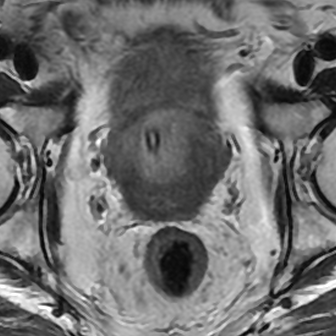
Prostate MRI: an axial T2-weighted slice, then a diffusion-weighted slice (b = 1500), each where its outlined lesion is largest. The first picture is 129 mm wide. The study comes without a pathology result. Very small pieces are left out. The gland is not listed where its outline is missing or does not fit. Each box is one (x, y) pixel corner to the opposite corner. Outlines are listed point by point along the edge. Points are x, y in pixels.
T2: lesion at outline 202,139 227,143 235,152 232,167 203,212 184,220 157,221 133,210 122,188 122,163 132,162 151,183 173,182 193,172 194,152.
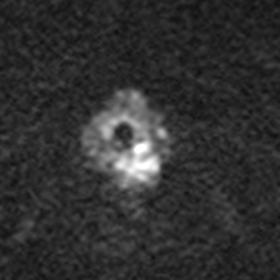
DWI: lesion at box (105, 134) to (163, 192).
The lesion outlined on T2 is in the prostate region, across the midline and measures 45 x 28 mm. The lesion outlined on DWI is in the left posterior gland, crossing the midline.